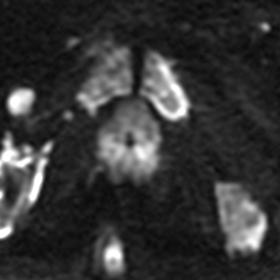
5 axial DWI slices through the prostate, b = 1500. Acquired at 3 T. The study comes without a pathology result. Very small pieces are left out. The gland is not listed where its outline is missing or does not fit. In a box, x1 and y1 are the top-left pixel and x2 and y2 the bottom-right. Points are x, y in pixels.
Picture 1. Position of the prostate gland: box x1=82 y1=100 x2=172 y2=185. The lesion (posterior gland on both sides of the midline, in 2 parts on this slice): box x1=97 y1=135 x2=120 y2=165; box x1=127 y1=143 x2=162 y2=173.
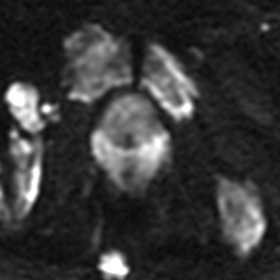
Picture 2. Prostate gland: box x1=72 y1=95 x2=177 y2=193. The lesion (posterior gland on both sides of the midline): box x1=87 y1=130 x2=170 y2=180.
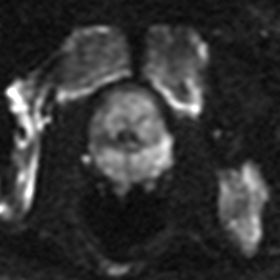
Picture 3. Position of the prostate gland: box x1=80 y1=78 x2=177 y2=183. The lesion (posterior gland on both sides of the midline): box x1=87 y1=135 x2=170 y2=175.
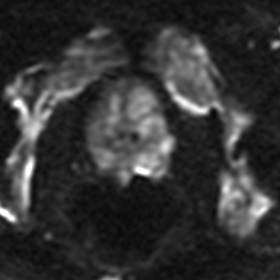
Picture 4. Position of the prostate gland: box x1=80 y1=68 x2=190 y2=190. The lesion is in the left side of the gland, at box x1=125 y1=80 x2=172 y2=180.
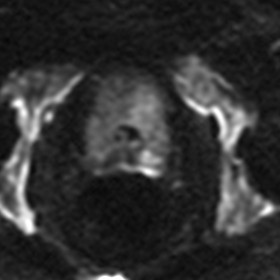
Picture 5. Prostate gland: box x1=80 y1=55 x2=177 y2=195. The lesion lies in the left side of the gland, in 2 parts on this slice: (146, 107); (153, 162).
The prostate has its largest area on picture 5. The lesion is in the left side of the gland, crossing the midline, on pictures 1 to 5; hyperintense to the adjacent tissue on picture 2.